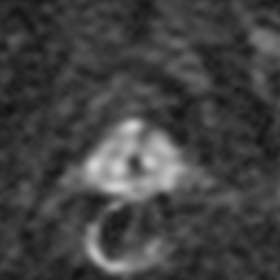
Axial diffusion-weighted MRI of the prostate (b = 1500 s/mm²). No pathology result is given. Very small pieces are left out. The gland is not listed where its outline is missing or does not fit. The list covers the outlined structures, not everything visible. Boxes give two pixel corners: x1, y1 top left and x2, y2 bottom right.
The prostate is at box x1=73 y1=109 x2=191 y2=210. No lesion is outlined on this slice.